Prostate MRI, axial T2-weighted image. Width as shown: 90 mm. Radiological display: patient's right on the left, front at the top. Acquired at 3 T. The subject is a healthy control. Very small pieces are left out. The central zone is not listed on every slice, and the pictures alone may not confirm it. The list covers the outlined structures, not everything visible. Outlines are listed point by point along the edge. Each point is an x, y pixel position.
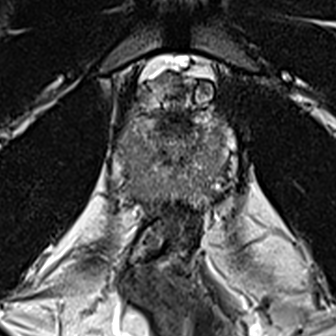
Peripheral zone (PZ): outline 199,112 212,114 229,134 229,167 218,188 202,205 142,205 132,199 119,158 119,140 127,128 136,119 155,119 152,152 163,164 186,164 201,151 195,123. Position of the transition zone: outline 164,123 188,125 197,132 199,151 195,158 185,164 166,164 160,158 151,145 151,134. The anterior fibromuscular stroma (AFMS) is at outline 166,114 186,114 191,123 162,121 161,117. The transition zone makes up about 20% of the gland's cross-section.